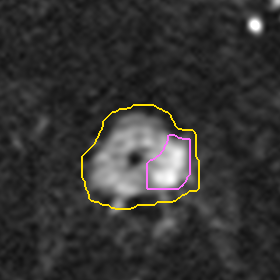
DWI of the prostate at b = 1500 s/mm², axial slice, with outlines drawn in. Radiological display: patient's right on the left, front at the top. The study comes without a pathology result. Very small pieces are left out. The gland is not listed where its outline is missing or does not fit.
Yellow: the prostate gland. Magenta: a lesion in the left side of the gland.
The lesion is hyperintense to the adjacent prostate tissue.